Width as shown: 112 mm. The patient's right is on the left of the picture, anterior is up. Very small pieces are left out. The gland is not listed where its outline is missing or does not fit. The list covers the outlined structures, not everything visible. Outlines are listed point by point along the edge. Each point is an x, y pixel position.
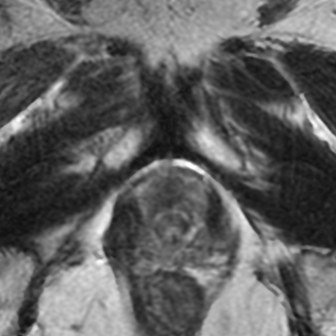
- Axial T2W image from a prostate MRI.
- Level: apex.
- Prostate: outline (175, 162) (210, 175) (236, 215) (241, 251) (226, 273) (141, 278) (122, 264) (120, 230) (134, 182).
- The lesion (left posterior gland): outline (207, 222) (213, 226) (218, 241) (214, 262) (201, 269) (181, 265) (177, 262) (180, 247). Size on this slice: 17 x 12 mm.
- The gland measures 39 mm transverse by 38 mm anteroposterior on this slice.